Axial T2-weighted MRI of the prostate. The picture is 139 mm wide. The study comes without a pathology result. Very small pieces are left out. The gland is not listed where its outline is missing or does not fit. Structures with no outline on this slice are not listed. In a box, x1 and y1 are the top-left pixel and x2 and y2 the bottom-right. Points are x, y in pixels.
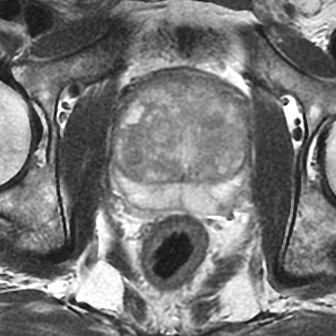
Findings: This slice is at the mid-gland. The prostate is at box x1=101 y1=66 x2=260 y2=222. Position of the central gland: (178, 128). Periprostatic adipose tissue: (153, 59). It is outlined anterior to the prostate. In the midline the fat in front of the gland is 5 mm thick. Lesion 1 is in the left central gland, at (216, 136). It measures 21 x 18 mm. Lesion 2 lies in the right central gland: (136, 140). It measures 18 x 12 mm. The gland measures 66 mm transverse by 64 mm anteroposterior on this slice.